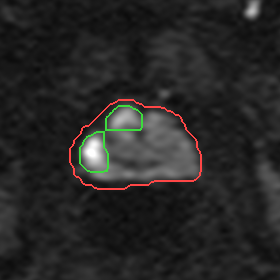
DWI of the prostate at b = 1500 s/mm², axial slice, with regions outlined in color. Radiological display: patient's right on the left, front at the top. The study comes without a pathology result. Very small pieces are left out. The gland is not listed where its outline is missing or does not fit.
- Outlined in red: the prostate.
- Green: a lesion in the right side of the gland.
Relative to the tissue around it, the lesion is markedly hyperintense.